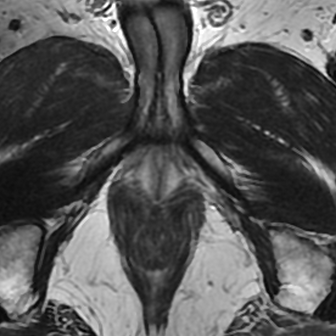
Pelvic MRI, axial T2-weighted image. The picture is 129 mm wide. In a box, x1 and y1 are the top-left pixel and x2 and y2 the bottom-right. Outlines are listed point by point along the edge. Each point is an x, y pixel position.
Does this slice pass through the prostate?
No. The slice is inferior to the prostate apex.